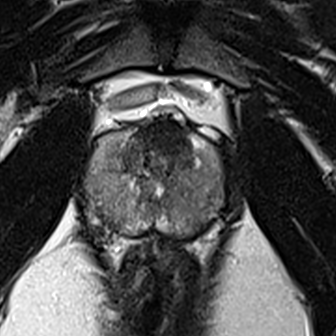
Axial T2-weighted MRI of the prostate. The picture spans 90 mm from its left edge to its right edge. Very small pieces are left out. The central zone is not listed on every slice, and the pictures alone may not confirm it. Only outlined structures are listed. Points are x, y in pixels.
Position of the peripheral zone: (192, 199). Transition zone: (152, 155). Anterior fibromuscular stroma: (154, 123). On this slice the prostate is 36 mm wide and 31 mm front to back. About 25% of the gland's area here is transition zone. The peripheral zone is hyperintense to the transition zone.